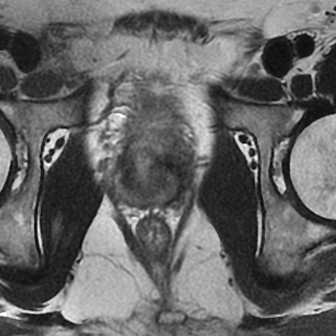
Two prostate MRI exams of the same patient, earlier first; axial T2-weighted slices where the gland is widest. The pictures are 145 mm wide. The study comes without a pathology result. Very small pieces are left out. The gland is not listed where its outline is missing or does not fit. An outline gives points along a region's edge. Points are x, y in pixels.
Position of the prostate: outline 149,97 178,106 204,147 194,199 173,215 122,209 107,192 132,111.
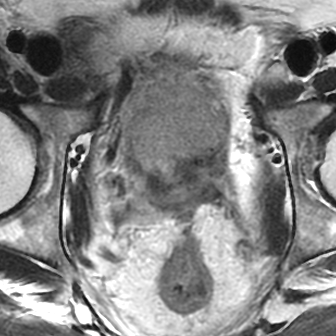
Position of the prostate: outline 165,79 211,88 229,120 217,156 235,167 232,200 184,225 158,220 140,204 138,187 149,172 132,166 121,134 129,97 148,81.
Findings: The gland's cross-section measures 41 x 50 mm on the earlier exam and 48 x 62 mm (transverse x anteroposterior) on the later one.